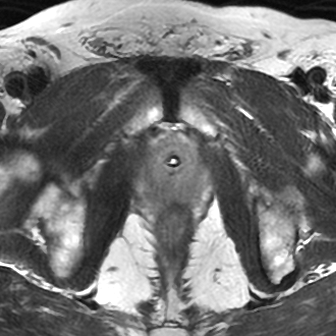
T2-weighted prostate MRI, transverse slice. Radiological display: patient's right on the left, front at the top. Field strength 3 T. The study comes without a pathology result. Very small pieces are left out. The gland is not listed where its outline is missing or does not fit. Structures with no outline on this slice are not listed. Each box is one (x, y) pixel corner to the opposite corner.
- The slice passes through the prostate at the apex.
- Prostate gland: box (133, 131) to (211, 220).
- The lesion is in the left posterior gland, at box (173, 175) to (209, 208).